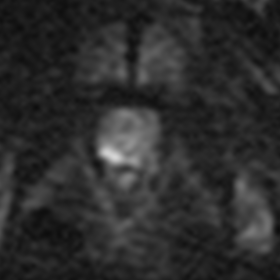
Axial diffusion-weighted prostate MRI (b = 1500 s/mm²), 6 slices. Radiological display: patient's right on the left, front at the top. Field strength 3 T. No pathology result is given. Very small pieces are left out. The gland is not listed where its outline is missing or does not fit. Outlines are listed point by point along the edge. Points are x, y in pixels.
Picture 1. The prostate is at outline 106,101 152,101 166,111 173,151 157,174 112,178 89,166 85,118 94,105. The lesion lies in the right posterior gland: outline 102,130 147,157 136,168 105,167 92,151 92,140.
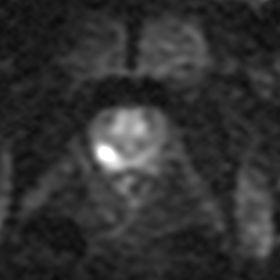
Picture 2. Position of the prostate: outline 106,102 159,102 171,113 179,129 179,158 168,173 152,181 109,181 90,166 82,127 86,114. The lesion is in the right posterior gland, at outline 98,138 114,142 137,164 131,170 105,170 93,154 93,143.
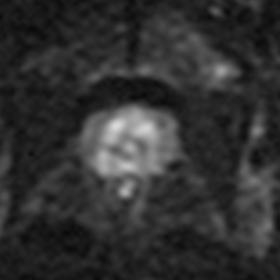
Picture 3. Prostate: outline 122,98 146,99 179,114 186,125 186,151 174,174 139,185 111,185 83,166 79,114 87,106.
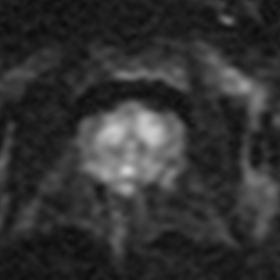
Picture 4. Prostate: outline 112,99 163,102 182,110 197,129 197,162 190,173 149,195 98,195 76,188 61,165 61,132 73,113 86,113.
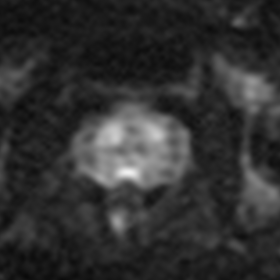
Picture 5. Position of the prostate: outline 109,95 159,102 190,125 194,165 178,188 139,199 92,192 76,181 68,165 68,136 78,118.
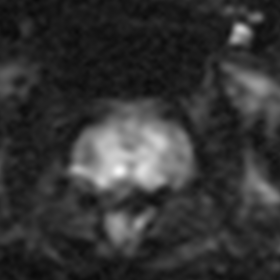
Picture 6. Position of the prostate: outline 127,94 156,94 174,101 198,136 198,180 168,203 101,204 73,188 64,177 67,139 82,114.
- The gland's cross-section is largest on picture 6.
- The lesion: right posterior gland, outlined on pictures 1 to 2, largest on picture 1; hyperintense to the adjacent tissue on picture 1.